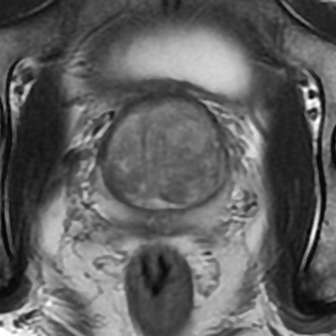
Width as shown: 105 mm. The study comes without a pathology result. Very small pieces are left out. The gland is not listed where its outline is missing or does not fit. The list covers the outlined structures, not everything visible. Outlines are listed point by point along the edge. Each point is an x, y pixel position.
Prostate MRI, axial T2-weighted image. Position of the prostate: outline (163, 87) (213, 96) (231, 118) (242, 193) (215, 235) (121, 234) (104, 229) (89, 208) (85, 159) (101, 122) (131, 95). Central gland: outline (167, 98) (193, 98) (209, 109) (223, 174) (180, 210) (122, 214) (101, 200) (94, 178) (110, 125) (126, 111). Periprostatic fat, in 2 parts: (50, 260); outline (223, 96) (251, 103) (259, 114) (265, 136) (265, 226) (256, 262) (232, 230) (247, 184) (247, 170) (241, 144) (223, 108). It lies on both sides of the gland. The lesion (right posterior central gland): outline (110, 159) (128, 165) (135, 172) (141, 184) (141, 198) (122, 201) (112, 191) (107, 184) (107, 164). Size on this slice: 15 x 9 mm. It is mildly hypointense to the adjacent prostate tissue. On this slice the prostate is 48 mm wide and 46 mm front to back. The central gland makes up about 60% of the gland's cross-section.